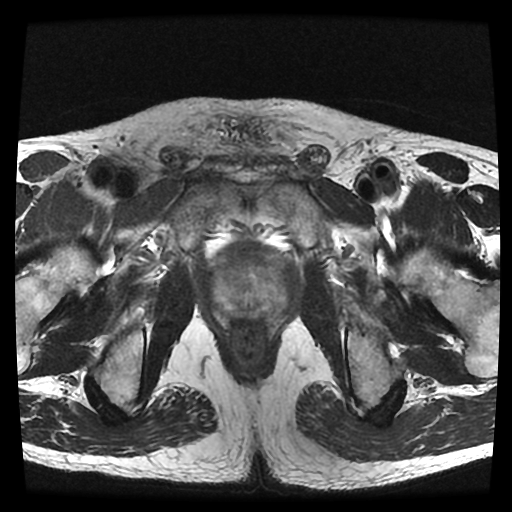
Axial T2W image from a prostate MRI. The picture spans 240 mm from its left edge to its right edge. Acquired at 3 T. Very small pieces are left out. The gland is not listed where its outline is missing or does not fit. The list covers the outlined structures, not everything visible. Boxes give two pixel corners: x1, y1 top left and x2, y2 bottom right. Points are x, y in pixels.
- The slice passes through the prostate at the mid-gland.
- Prostate gland: box x1=210 y1=239 x2=298 y2=320.
- Periprostatic adipose tissue: (266, 228). It is outlined anterior to the prostate. In the midline the fat in front of the gland is 13 mm thick.
- The lesion lies in the right anterior gland, crossing the midline: (245, 253). It measures 20 x 11 mm. It is hypointense to the adjacent prostate tissue.